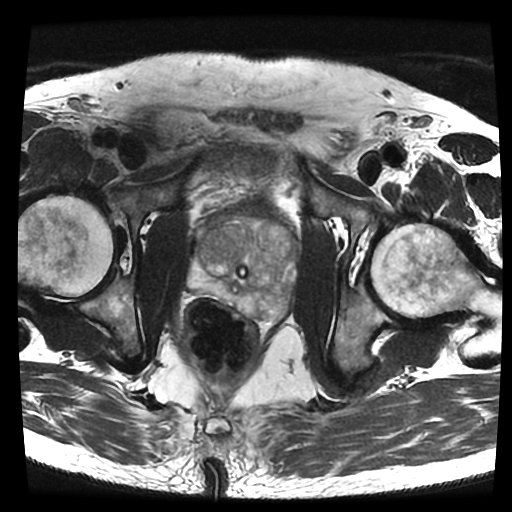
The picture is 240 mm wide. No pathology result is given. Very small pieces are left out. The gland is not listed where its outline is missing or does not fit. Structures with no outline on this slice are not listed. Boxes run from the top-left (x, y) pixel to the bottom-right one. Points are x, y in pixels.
- T2-weighted prostate MRI, transverse slice.
- The slice passes through the prostate at the mid-gland.
- Position of the prostate: box (185, 197) to (305, 325).
- Central gland: (251, 253).
- The periprostatic adipose tissue is at (206, 184). It lies anterior to the gland. Anterior midline fat thickness: 10 mm.
- The lesion lies in the right anterior central gland: (217, 241). Size on this slice: 24 x 15 mm. Relative to the tissue around it, it is mildly hypointense.
- On this slice the prostate is 56 mm wide and 60 mm front to back.